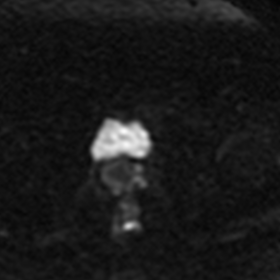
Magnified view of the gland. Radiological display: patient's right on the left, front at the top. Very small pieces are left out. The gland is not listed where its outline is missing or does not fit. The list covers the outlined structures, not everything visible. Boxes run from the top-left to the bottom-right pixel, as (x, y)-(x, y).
- DWI of the prostate at b = 1500 s/mm², axial slice.
- Position of the prostate gland: box (91, 113)-(165, 208).
- Lesion 1 is in the anterior gland on both sides of the midline, at box (91, 113)-(153, 161). It takes up about 45% of the gland's cross-section. Relative to the tissue around it, it is markedly hyperintense.
- Lesion 2 is in the posterior gland on both sides of the midline, at box (110, 170)-(153, 199). It is hyperintense to the adjacent prostate tissue.